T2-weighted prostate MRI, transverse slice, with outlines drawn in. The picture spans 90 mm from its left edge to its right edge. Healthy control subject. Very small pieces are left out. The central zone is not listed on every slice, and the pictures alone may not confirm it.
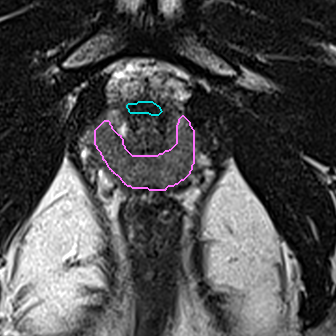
Outlined in cyan: the anterior fibromuscular stroma. The magenta line outlines the peripheral zone (PZ).